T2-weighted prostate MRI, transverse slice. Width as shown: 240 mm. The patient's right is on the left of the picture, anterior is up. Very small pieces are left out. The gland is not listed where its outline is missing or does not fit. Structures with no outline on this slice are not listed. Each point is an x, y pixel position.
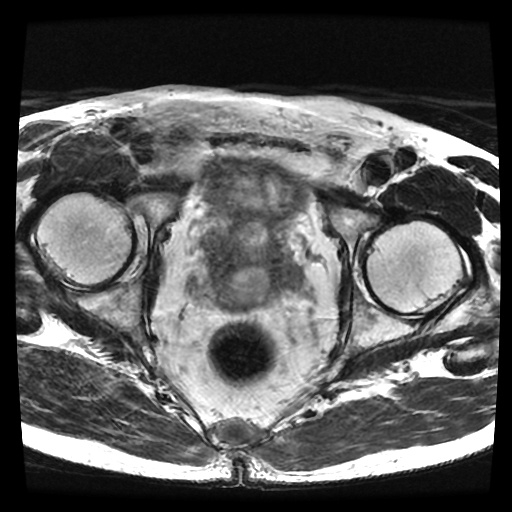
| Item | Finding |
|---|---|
| Periprostatic fat | (184, 265); (316, 253); on both sides of the gland |
| Lesion | prostate region, across the midline; (243, 284); 30 x 26 mm |